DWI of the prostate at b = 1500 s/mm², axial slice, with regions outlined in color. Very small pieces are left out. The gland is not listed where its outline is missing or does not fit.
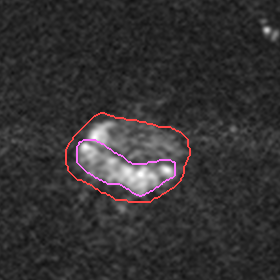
Outlines: The red line outlines the prostate. Magenta: a lesion in the gland on both sides of the midline.
Relative to the tissue around it, the lesion is markedly hyperintense.